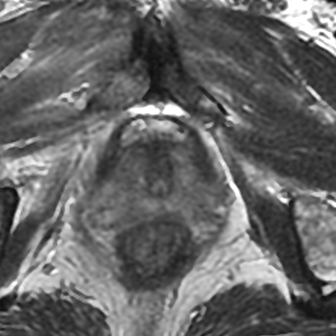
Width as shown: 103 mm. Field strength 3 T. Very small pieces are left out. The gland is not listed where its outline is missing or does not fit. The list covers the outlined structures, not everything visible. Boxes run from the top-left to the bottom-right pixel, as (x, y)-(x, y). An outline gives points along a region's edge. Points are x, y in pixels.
Axial T2W image from a prostate MRI. Position of the prostate: box (89, 116)-(229, 233). Central gland: box (143, 150)-(178, 204). Periprostatic adipose tissue: outline (161, 96) (179, 102) (191, 111) (191, 117) (126, 116) (121, 112) (127, 101). It is outlined anterior to the prostate. Anterior midline fat thickness: 5 mm. No lesion is outlined on this slice. On this slice the prostate is 43 mm wide and 36 mm front to back. About 15% of the gland's area here is central gland.